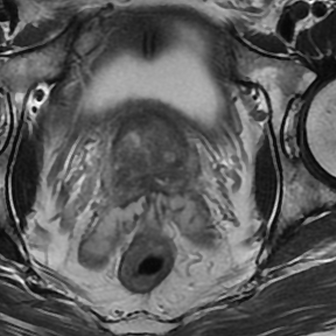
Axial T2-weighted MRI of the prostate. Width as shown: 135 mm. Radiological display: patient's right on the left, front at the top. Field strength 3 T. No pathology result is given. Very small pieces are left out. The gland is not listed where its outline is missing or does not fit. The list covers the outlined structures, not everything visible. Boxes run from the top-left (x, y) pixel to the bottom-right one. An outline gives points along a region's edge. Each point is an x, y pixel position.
- The slice passes through the prostate at the base.
- Position of the prostate gland: box (99, 102) to (203, 211).
- Central gland: box (112, 106) to (194, 189).
- The lesion (left anterior central gland): outline 146,108 164,111 175,118 177,124 189,134 190,144 188,146 180,146 165,126 147,117. Size on this slice: 23 x 7 mm. Relative to the tissue around it, it is mildly hypointense.
- On this slice the prostate is 42 mm wide and 44 mm front to back.
- The central gland makes up about 65% of the gland's cross-section.